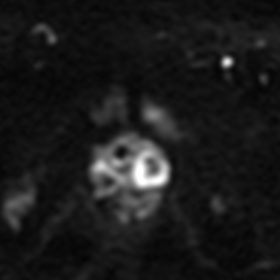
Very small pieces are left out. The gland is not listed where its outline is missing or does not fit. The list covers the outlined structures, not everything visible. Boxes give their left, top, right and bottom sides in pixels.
- Axial diffusion-weighted MRI of the prostate (b = 1500 s/mm²).
- Prostate: box left=79, top=122, right=177, bottom=204.
- The lesion lies in the left side of the gland: box left=125, top=143, right=171, bottom=189. It occupies about 25% of the gland on this slice. It is markedly hyperintense to the adjacent prostate tissue.